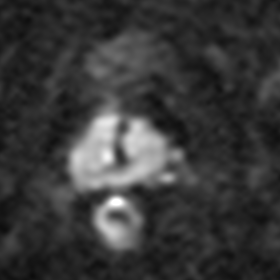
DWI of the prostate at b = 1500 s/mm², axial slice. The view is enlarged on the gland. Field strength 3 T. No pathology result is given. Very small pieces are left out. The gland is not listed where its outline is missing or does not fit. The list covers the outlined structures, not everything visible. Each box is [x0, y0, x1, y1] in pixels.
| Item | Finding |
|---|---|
| Prostate | box [55, 101, 195, 209] |
| Lesion | none outlined |